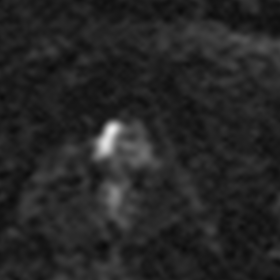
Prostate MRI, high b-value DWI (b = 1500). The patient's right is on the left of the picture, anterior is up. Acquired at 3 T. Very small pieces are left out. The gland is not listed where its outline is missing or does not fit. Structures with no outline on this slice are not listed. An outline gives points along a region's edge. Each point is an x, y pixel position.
{"prostate": "outline (101, 95) (137, 100) (164, 127) (168, 163) (159, 176) (120, 184) (73, 173) (76, 116)", "lesion": "right side of the gland; outline (110, 111) (125, 116) (126, 141) (110, 167) (97, 168) (84, 159) (84, 143) (92, 123); about 25% of the gland's cross-section; markedly hyperintense to the adjacent tissue"}